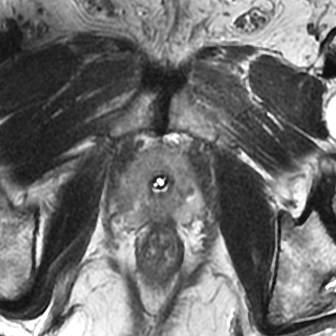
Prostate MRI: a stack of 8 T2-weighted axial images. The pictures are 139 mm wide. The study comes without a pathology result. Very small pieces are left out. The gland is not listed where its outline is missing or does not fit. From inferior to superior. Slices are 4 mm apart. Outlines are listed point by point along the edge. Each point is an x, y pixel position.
Picture 1, apex. The lesion (gland on both sides of the midline, in 2 parts on this slice): outline 154,148 184,151 193,164 191,173 184,175 179,170 168,167 157,169 130,196 119,197 114,194 110,188 110,177 117,164 135,152; outline 169,187 188,188 195,193 196,200 186,206 168,226 157,228 148,220 147,208 157,193.
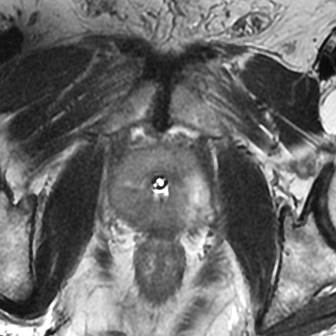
Picture 2, apex. The lesion lies in the right side of the gland, crossing the midline: outline 158,143 185,150 196,161 197,171 188,178 176,180 179,175 176,165 158,162 143,173 141,180 145,193 168,217 167,228 153,233 135,227 117,210 110,192 110,178 122,155.
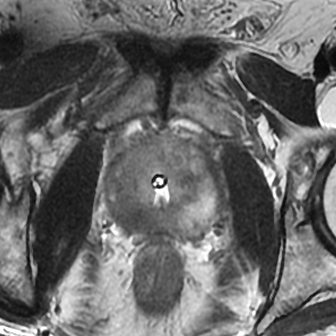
Picture 3, mid-gland. The lesion lies in the right side of the gland: outline 146,137 154,138 156,146 142,170 139,192 145,206 158,209 167,221 166,231 158,236 138,235 119,228 112,221 105,200 116,163 126,150.
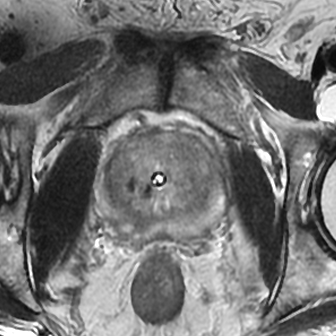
Picture 4, mid-gland. Central gland: outline 144,128 187,134 211,154 212,199 187,220 137,224 122,217 107,194 110,157.
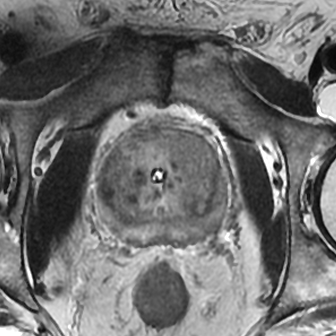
Picture 5, mid-gland. Central gland: outline 151,128 193,132 216,152 213,196 189,219 130,222 102,195 103,177 119,146.
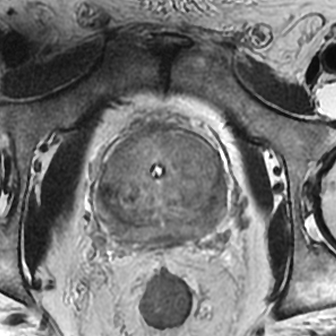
Picture 6, mid-gland. Central gland: outline 158,125 183,128 211,151 220,169 217,199 204,218 191,224 120,224 100,201 101,165 120,142.
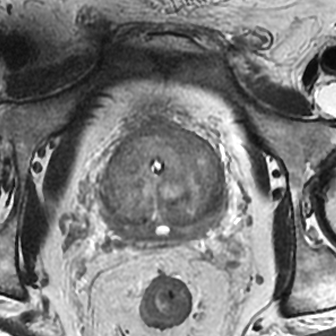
Picture 7. Position of the central gland: outline 153,124 191,134 214,158 218,199 193,224 139,227 122,222 112,210 115,156 135,131.
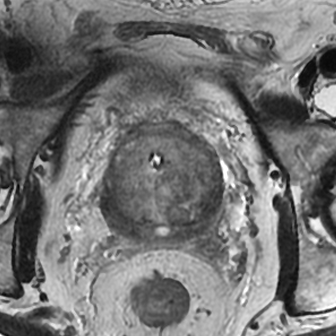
Picture 8. The central gland is at outline 140,130 183,134 212,157 220,195 204,222 183,230 156,230 128,219 115,199 114,156 119,143.
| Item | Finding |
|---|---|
| Gland | 56 x 51 mm (transverse x anteroposterior) at its widest |
| Lesion | right side of the gland, crossing the midline, apex to mid-gland; pictures 1 to 3, about 7.3 mL |